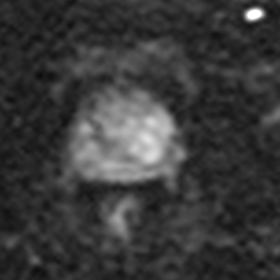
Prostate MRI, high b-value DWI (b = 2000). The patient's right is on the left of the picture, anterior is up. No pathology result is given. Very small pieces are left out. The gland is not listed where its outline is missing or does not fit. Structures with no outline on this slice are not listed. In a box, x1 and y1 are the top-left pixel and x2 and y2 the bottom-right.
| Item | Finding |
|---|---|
| Prostate gland | box x1=65 y1=80 x2=186 y2=186 |
| Lesion | left side of the gland, crossing the midline; box x1=112 y1=113 x2=175 y2=164; hyperintense to the adjacent tissue |